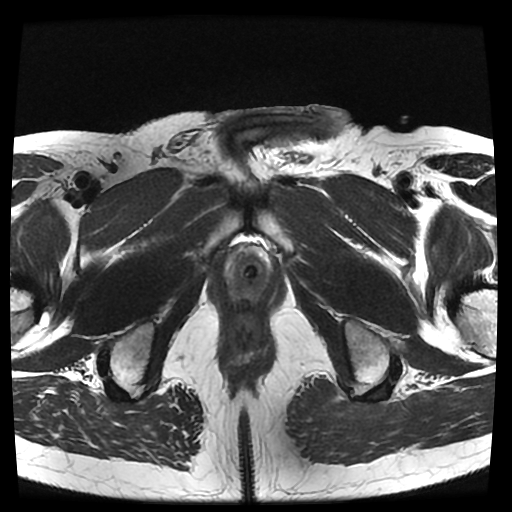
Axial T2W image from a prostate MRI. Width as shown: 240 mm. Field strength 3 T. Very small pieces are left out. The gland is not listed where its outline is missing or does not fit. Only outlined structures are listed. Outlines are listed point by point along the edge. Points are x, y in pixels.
- Level: apex.
- Position of the prostate gland: outline (241, 240) (261, 242) (276, 261) (268, 292) (251, 304) (230, 301) (219, 282) (222, 257).
- Position of the central gland: outline (249, 255) (266, 261) (266, 276) (258, 284) (243, 284) (237, 278) (237, 265).
- Periprostatic fat: outline (240, 226) (263, 230) (277, 241) (277, 249) (272, 250) (266, 245) (250, 239) (242, 239) (227, 245) (230, 232). It is outlined anterior to the prostate.
- No lesion is outlined on this slice.